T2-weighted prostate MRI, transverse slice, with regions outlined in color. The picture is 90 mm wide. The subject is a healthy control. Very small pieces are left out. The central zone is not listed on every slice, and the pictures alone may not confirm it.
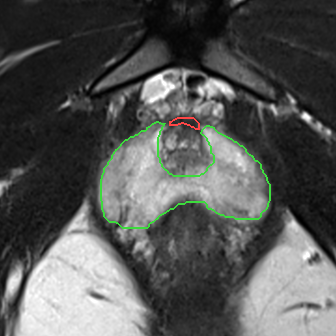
Red: the anterior fibromuscular stroma. The green line outlines the peripheral zone (PZ).